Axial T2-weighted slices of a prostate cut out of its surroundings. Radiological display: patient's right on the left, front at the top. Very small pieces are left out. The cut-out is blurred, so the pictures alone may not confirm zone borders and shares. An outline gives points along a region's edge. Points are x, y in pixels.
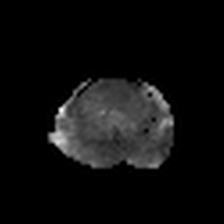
Picture 1. Position of the peripheral zone (PZ): outline (81, 83) (86, 84) (73, 103) (73, 126) (100, 150) (125, 150) (145, 134) (155, 120) (156, 109) (151, 94) (142, 83) (158, 89) (170, 105) (174, 119) (174, 142) (170, 156) (158, 168) (135, 168) (125, 162) (111, 168) (92, 168) (67, 157) (48, 141) (48, 134) (55, 130) (55, 117) (60, 107).
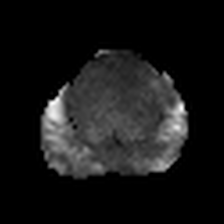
Picture 2. Peripheral zone (PZ): outline (164, 73) (173, 79) (188, 113) (188, 138) (180, 157) (165, 172) (143, 176) (108, 172) (75, 179) (48, 167) (41, 149) (41, 116) (63, 86) (69, 84) (70, 120) (89, 146) (146, 143) (162, 131) (170, 108) (170, 92) (163, 81).
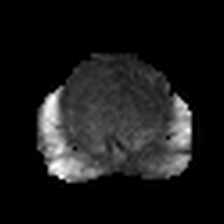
Picture 3. Position of the peripheral zone (PZ): outline (60, 86) (65, 87) (59, 102) (59, 123) (66, 141) (83, 154) (108, 161) (140, 157) (164, 143) (174, 123) (175, 94) (188, 105) (192, 116) (192, 156) (188, 167) (169, 179) (143, 179) (115, 172) (84, 183) (69, 183) (49, 175) (44, 156) (37, 148) (37, 110) (45, 97).
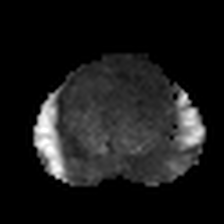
Picture 4. Peripheral zone (PZ): right part outline (61, 87) (62, 135) (70, 159) (86, 175) (115, 177) (97, 186) (71, 186) (45, 171) (34, 146) (34, 126) (41, 105); left part outline (175, 83) (187, 93) (192, 105) (198, 108) (206, 127) (206, 141) (198, 164) (170, 183) (146, 186) (131, 182) (125, 177) (143, 175) (157, 168) (170, 148) (170, 141) (177, 127).
{"gland": "largest cross-section on picture 4", "central gland": "about 60% of the outlined gland"}